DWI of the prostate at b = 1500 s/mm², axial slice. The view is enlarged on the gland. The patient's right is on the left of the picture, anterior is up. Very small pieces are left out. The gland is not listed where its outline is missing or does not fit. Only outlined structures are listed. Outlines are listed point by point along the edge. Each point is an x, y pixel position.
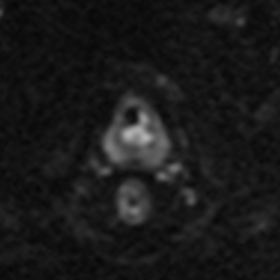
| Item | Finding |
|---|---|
| Prostate gland | outline 121,82 143,86 171,120 175,158 161,169 115,173 93,160 96,127 105,117 111,93 |
| Lesion | gland on both sides of the midline; outline 142,107 152,107 162,120 164,151 143,157 121,157 106,151 106,131; about 40% of the gland's cross-section; markedly hyperintense to the adjacent tissue |